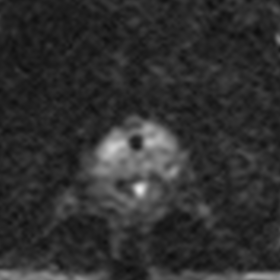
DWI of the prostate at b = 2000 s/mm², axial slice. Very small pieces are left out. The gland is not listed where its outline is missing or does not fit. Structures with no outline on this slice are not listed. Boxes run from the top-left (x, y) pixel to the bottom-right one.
The prostate is at box (79, 104) to (196, 193). No lesion is outlined on this slice.